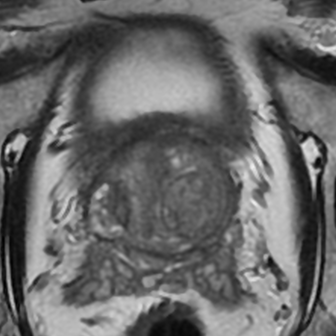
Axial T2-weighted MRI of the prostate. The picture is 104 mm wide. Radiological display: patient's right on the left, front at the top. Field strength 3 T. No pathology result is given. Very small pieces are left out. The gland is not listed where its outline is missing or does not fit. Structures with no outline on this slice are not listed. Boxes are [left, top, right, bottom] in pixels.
- The slice passes through the prostate at the base.
- Position of the prostate gland: box [88, 133, 235, 265].
- No lesion is outlined on this slice.
- On this slice the prostate is 45 mm wide and 41 mm front to back.